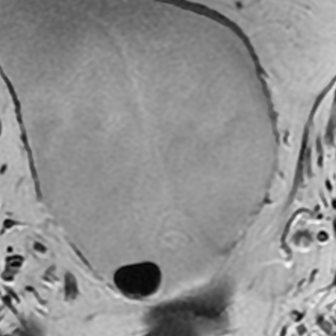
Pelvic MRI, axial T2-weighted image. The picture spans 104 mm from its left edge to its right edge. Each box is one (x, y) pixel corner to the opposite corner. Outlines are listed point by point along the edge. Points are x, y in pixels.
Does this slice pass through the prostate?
No. The slice is superior to the prostate base.